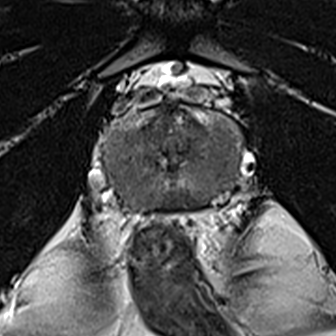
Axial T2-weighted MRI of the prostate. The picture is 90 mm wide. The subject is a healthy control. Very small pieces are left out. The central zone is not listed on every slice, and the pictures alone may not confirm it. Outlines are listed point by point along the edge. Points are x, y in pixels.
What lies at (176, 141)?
The transition zone (TZ).
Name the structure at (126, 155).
The peripheral zone (PZ).
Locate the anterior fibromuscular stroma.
Outline (167, 102) (182, 103) (191, 112) (164, 114) (160, 117) (157, 107).